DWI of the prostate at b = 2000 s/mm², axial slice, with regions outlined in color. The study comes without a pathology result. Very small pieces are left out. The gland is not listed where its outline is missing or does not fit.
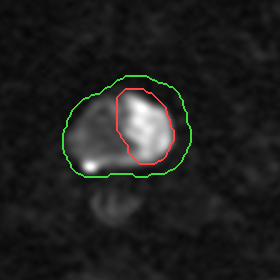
Green: the prostate. The red line outlines a lesion in the left side of the gland.
Relative to the tissue around it, the lesion is markedly hyperintense.